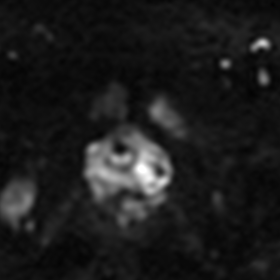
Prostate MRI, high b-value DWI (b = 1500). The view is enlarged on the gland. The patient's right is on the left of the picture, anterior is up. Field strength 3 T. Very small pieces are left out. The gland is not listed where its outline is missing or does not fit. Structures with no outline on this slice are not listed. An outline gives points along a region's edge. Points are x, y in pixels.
Prostate: outline 123,118 152,125 184,166 179,195 148,223 123,223 108,216 95,207 78,183 86,150. The lesion lies in the left side of the gland: outline 137,149 167,153 177,173 173,186 154,201 135,198 125,185 125,166. It occupies about 25% of the gland on this slice. Relative to the tissue around it, it is markedly hyperintense.